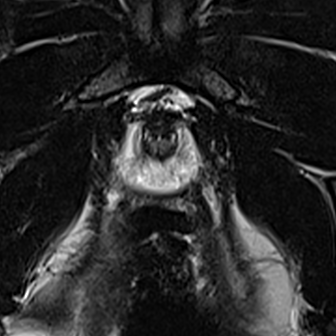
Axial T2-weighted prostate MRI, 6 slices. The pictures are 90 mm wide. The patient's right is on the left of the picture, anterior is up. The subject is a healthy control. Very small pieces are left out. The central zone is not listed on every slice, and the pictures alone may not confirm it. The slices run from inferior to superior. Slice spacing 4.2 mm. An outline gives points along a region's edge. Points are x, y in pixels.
Picture 1. Position of the peripheral zone: outline (128, 122) (142, 124) (139, 147) (157, 161) (167, 161) (178, 150) (180, 122) (193, 128) (199, 172) (185, 191) (155, 195) (134, 189) (120, 175) (116, 158) (122, 148) (122, 128).
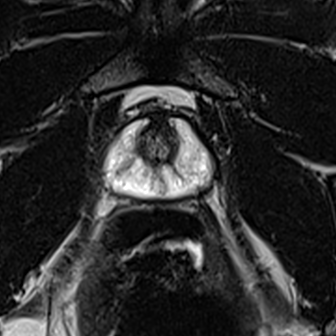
Picture 2. Position of the transition zone: outline (151, 120) (170, 124) (182, 141) (182, 151) (171, 166) (148, 167) (133, 147) (139, 130).
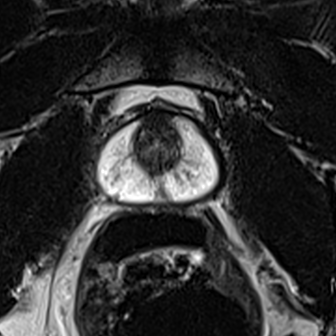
Picture 3. Transition zone: outline (147, 124) (174, 124) (186, 143) (184, 160) (163, 176) (149, 176) (133, 158) (133, 134).
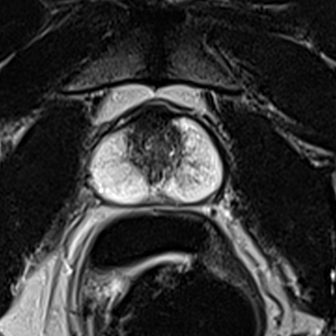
Picture 4. The transition zone is at outline (164, 123) (183, 128) (183, 166) (167, 184) (152, 186) (125, 149) (135, 129).
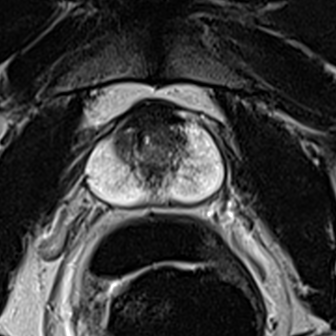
Picture 5. The transition zone is at outline (145, 125) (188, 132) (188, 163) (174, 184) (147, 188) (121, 159) (118, 132).
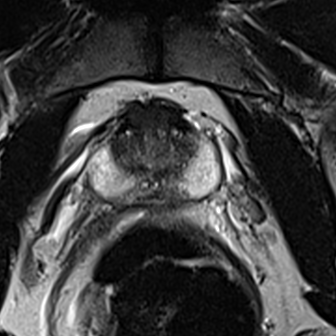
Picture 6. The transition zone is at outline (131, 126) (192, 129) (202, 152) (181, 179) (166, 170) (130, 176) (115, 161) (113, 137).
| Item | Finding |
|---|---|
| Gland | 37 x 25 mm (transverse x anteroposterior) at its widest |
| Transition zone | about 30% of the outlined gland |